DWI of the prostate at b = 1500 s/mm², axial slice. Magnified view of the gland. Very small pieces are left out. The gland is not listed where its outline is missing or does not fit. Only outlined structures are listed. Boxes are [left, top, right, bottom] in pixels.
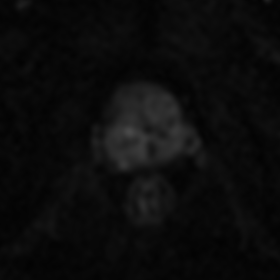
{"prostate gland": "box [82, 68, 209, 194]", "lesion": "gland on both sides of the midline; box [92, 108, 195, 181]; about 45% of the gland's cross-section; hyperintense to the adjacent tissue"}